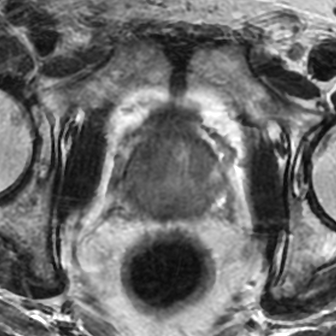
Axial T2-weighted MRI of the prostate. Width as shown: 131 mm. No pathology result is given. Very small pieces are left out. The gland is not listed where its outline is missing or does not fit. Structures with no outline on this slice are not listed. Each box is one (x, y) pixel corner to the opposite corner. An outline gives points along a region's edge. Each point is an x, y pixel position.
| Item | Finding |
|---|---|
| Level | mid-gland |
| Prostate | box (115, 106) to (232, 223) |
| Periprostatic fat | outline 142,88 169,88 171,89 170,100 166,103 154,103 119,150 111,166 110,195 114,202 112,214 102,220 95,230 78,242 81,209 87,189 98,177 103,166 103,138 108,125 109,110 126,93; outline 187,85 216,90 227,101 240,123 242,170 246,179 248,206 256,233 238,229 227,217 228,203 234,195 236,186 236,161 223,133 206,117 186,108; anterior to and on both sides of the gland |
| Lesion | right side of the gland, crossing the midline, in 2 parts on this slice; outline 159,129 170,130 169,181 183,191 204,190 209,200 207,213 188,217 161,215 130,196 124,187 130,154 150,132; box (188, 136) to (216, 176); about 45% of the gland's cross-section; mildly hypointense to the adjacent tissue |
| Gland size | 45 x 45 mm (transverse x anteroposterior) |